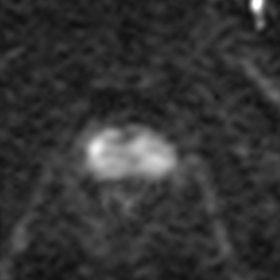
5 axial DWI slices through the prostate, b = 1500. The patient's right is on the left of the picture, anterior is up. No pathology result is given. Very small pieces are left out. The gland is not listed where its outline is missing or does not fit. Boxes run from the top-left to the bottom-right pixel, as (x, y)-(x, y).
Picture 1. Prostate gland: box (79, 126)-(180, 188).
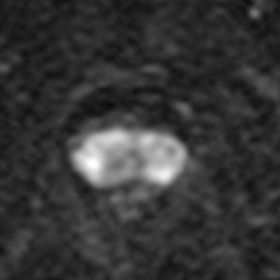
Picture 2. Prostate gland: box (63, 122)-(191, 196).
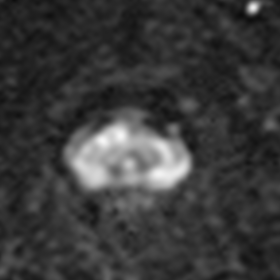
Picture 3. The prostate gland is at box (63, 107)-(203, 196).
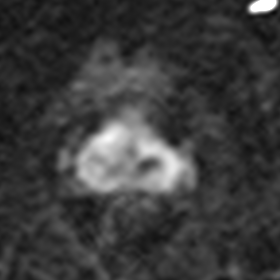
Picture 4. The prostate gland is at box (71, 111)-(199, 208).
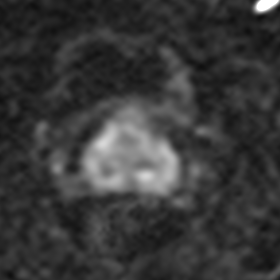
Picture 5. The prostate gland is at box (83, 103)-(184, 196).
- No lesion is outlined on any slice.